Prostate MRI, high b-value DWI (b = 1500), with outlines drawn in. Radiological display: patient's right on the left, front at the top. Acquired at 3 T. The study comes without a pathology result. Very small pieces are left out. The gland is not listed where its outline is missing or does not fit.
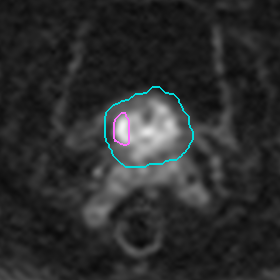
The cyan line outlines the prostate gland. The magenta line outlines a lesion in the right side of the gland.
The lesion is hyperintense to the adjacent prostate tissue.